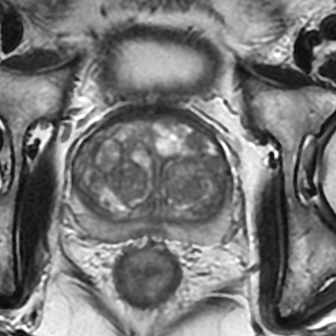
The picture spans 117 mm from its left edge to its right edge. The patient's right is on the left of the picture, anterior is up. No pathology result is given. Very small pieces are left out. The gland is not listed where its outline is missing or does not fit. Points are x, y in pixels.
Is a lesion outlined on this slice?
No.
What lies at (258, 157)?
The periprostatic fat.
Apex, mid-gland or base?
Mid-gland.
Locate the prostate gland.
(149, 174).
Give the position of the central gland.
(160, 169).
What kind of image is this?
T2-weighted prostate MRI, transverse slice.